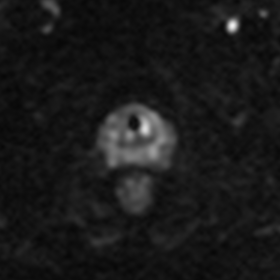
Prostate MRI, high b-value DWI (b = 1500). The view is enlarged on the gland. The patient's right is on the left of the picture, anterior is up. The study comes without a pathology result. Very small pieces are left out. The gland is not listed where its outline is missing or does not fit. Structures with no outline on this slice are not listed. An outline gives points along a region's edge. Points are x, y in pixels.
Position of the prostate gland: outline (115, 95) (149, 95) (176, 110) (186, 128) (186, 151) (173, 175) (101, 172) (99, 162) (85, 151) (94, 110) (103, 98). The lesion lies in the left side of the gland: outline (139, 110) (152, 110) (160, 117) (152, 145) (132, 144) (132, 123). It is hyperintense to the adjacent prostate tissue.